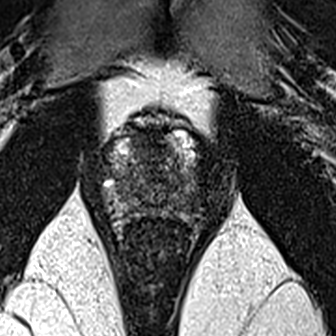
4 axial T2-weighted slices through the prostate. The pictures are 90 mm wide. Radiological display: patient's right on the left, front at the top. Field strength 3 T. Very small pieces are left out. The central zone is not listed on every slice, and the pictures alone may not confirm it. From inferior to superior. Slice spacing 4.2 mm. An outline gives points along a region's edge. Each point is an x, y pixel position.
Picture 1. Peripheral zone: outline (175, 133) (188, 135) (197, 150) (196, 189) (180, 202) (135, 204) (121, 185) (117, 150) (124, 140) (133, 140) (142, 171) (162, 174) (175, 165) (171, 144).
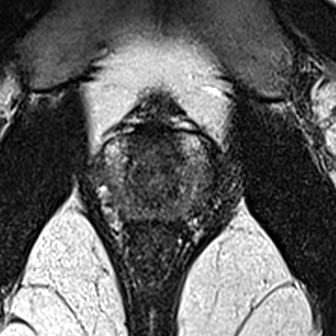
Picture 2. Peripheral zone: right part outline (123, 136) (132, 137) (134, 143) (134, 156) (126, 166) (128, 179) (145, 204) (145, 211) (136, 218) (125, 215) (115, 203) (106, 175) (108, 150); left part outline (181, 135) (194, 135) (203, 142) (209, 151) (210, 164) (210, 183) (203, 196) (203, 205) (186, 219) (176, 217) (169, 206) (184, 186) (184, 162) (175, 147).
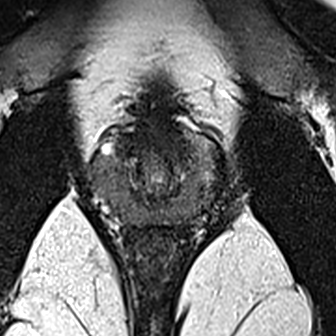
Picture 3. The central zone is at outline (162, 206) (172, 207) (182, 217) (181, 222) (175, 226) (153, 228) (136, 226) (146, 211).
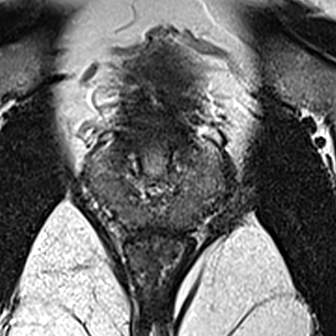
Picture 4. Central zone: outline (153, 210) (171, 216) (180, 229) (158, 233) (136, 228).
Summary: Largest cross-section on picture 4: 35 x 26 mm (transverse x anteroposterior). The transition zone accounts for about 25% of the outlined gland volume.